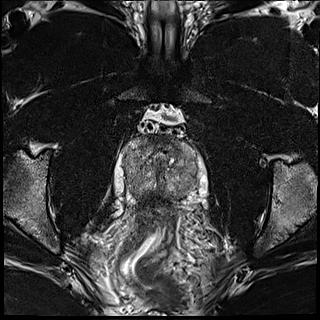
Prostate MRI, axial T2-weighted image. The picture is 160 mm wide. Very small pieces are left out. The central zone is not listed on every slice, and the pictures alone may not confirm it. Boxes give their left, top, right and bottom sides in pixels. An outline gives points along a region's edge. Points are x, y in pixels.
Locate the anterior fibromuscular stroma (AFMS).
Box left=149, top=136, right=174, bottom=145.
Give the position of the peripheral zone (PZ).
Box left=123, top=138, right=154, bottom=198; outline (174, 141) (185, 142) (194, 154) (195, 178) (184, 197) (170, 194) (165, 187) (167, 181) (173, 179) (182, 164) (182, 152).
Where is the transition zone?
Box left=147, top=146, right=181, bottom=177.